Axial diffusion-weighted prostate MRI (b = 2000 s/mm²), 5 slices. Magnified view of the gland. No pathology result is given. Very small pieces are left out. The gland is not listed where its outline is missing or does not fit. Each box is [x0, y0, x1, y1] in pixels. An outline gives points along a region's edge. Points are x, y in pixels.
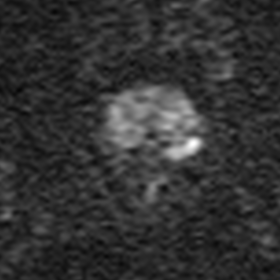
Picture 1. Prostate: box [93, 74, 211, 166]. The lesion (left posterior gland): box [153, 129, 204, 159].
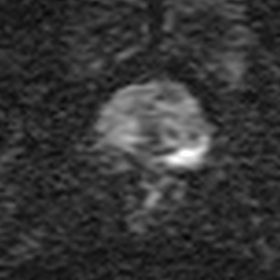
Picture 2. Position of the prostate: box [90, 74, 219, 177]. The lesion (left posterior gland): outline 205,126 211,127 211,154 203,162 179,169 173,166 157,166 149,161 150,152 161,152 183,144.
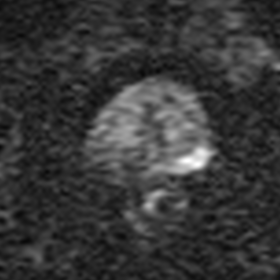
Picture 3. Position of the prostate: box [79, 71, 219, 188]. The lesion is in the left posterior gland, at box [145, 144, 215, 177].
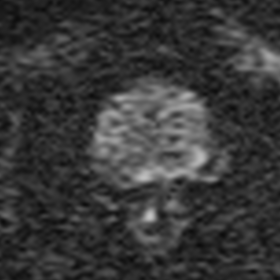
Picture 4. Position of the prostate: box [90, 78, 219, 188].
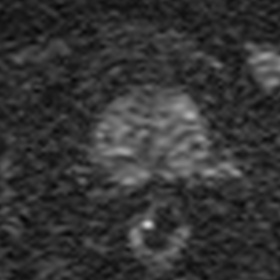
Picture 5. The prostate is at box [82, 74, 211, 188].
- The lesion is in the left posterior gland, on pictures 1 to 3; markedly hyperintense to the adjacent tissue on picture 2.